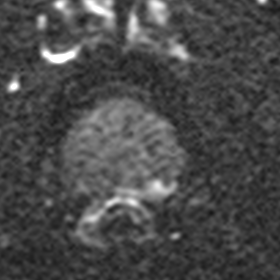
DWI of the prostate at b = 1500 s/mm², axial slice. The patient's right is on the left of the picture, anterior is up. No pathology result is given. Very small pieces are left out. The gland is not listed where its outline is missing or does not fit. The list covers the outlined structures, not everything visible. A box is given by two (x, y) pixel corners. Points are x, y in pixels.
{"prostate": "box (53, 96)-(191, 209)", "lesion": "left posterior gland; (151, 188); hyperintense to the adjacent tissue"}